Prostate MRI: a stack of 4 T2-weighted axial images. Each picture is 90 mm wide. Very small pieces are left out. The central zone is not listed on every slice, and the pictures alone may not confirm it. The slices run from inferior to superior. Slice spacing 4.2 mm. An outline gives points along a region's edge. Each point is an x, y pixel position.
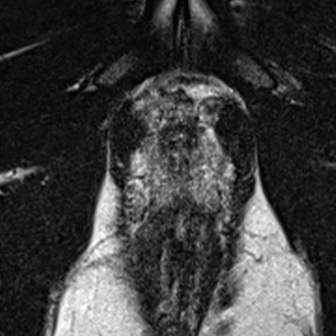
Picture 1. Anterior fibromuscular stroma: outline 168,125 193,125 199,136 162,136 162,129.
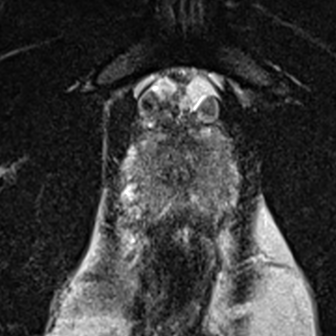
Picture 2. The anterior fibromuscular stroma is at outline 169,123 191,123 196,129 190,134 168,134 160,126.
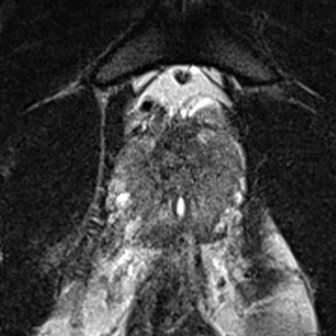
Picture 3. The anterior fibromuscular stroma is at outline 172,125 197,125 199,136 188,142 162,144 159,137.
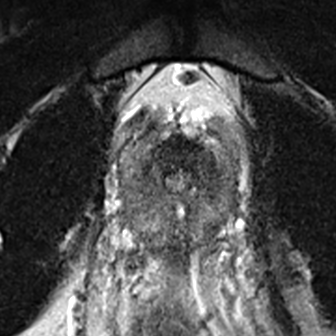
Picture 4. The anterior fibromuscular stroma is at outline 176,134 201,146 203,153 176,155 159,150 159,144.
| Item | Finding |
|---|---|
| Gland | 36 x 32 mm (transverse x anteroposterior) on picture 3 |
| Transition zone | about 25% of the outlined gland |